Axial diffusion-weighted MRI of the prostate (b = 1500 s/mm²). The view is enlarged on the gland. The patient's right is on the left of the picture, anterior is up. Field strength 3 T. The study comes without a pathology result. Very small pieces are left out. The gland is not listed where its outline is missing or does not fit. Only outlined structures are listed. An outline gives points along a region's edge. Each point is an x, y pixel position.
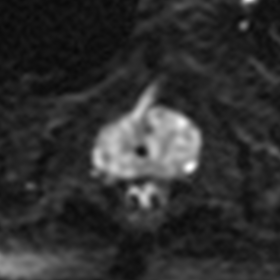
Findings: The prostate is at outline 140,104 177,108 205,124 206,164 198,176 153,176 137,182 98,182 88,175 83,167 88,140 120,112. No lesion is outlined on this slice.